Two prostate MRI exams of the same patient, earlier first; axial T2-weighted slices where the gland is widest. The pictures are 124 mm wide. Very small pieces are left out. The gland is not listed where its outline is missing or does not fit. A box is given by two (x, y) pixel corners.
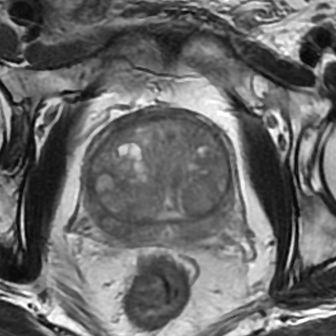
The prostate gland is at box (79, 104)-(238, 249).
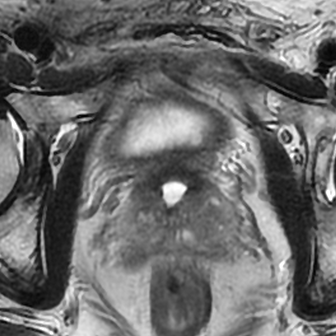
Position of the prostate gland: box (102, 158)-(247, 264).
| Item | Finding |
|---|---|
| Gland cross-section | smaller; 59 x 53 mm, then 53 x 39 mm (transverse x anteroposterior) |